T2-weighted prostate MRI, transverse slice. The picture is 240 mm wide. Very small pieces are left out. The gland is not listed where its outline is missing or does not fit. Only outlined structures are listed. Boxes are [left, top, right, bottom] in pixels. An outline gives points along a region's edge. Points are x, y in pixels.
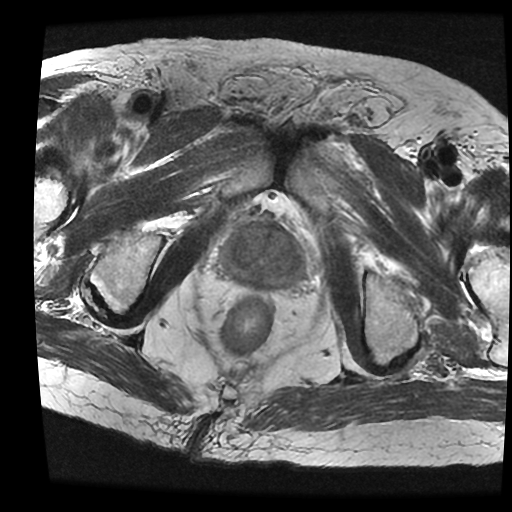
This slice is at the mid-gland. The prostate gland is at box [218, 214, 308, 292]. The central gland is at box [235, 223, 297, 278]. Position of the periprostatic fat: outline 273,189 286,190 305,204 326,253 330,274 328,296 321,296 304,287 311,275 309,253 304,237 283,217 271,212 252,215 233,226 220,239 217,245 217,275 200,267 208,239 228,216 253,194. It lies anterior to and on both sides of the gland. Anterior midline fat thickness: 10 mm. No lesion is outlined on this slice.